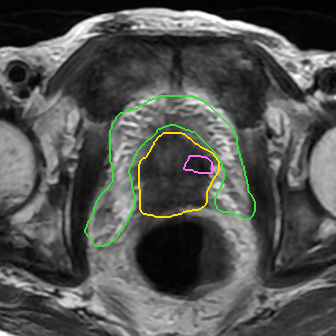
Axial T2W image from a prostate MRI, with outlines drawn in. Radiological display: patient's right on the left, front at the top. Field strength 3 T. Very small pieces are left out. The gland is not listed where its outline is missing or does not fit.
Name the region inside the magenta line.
A lesion in the left anterior gland.
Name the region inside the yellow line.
The prostate.
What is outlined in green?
The periprostatic adipose tissue.
The lesion is hypointense to the adjacent prostate tissue.